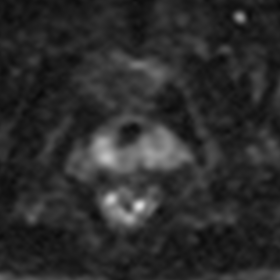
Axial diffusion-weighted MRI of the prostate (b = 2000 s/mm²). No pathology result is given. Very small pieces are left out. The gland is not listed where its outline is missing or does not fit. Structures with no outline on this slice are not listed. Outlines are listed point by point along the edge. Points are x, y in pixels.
- Position of the prostate gland: outline (109, 101) (121, 108) (157, 112) (186, 126) (198, 143) (194, 168) (179, 180) (140, 187) (98, 187) (77, 180) (65, 160) (69, 135) (81, 116).
- The lesion (right side of the gland): outline (95, 123) (114, 123) (122, 134) (126, 168) (118, 180) (95, 180) (83, 164) (83, 139). Relative to the tissue around it, it is hyperintense.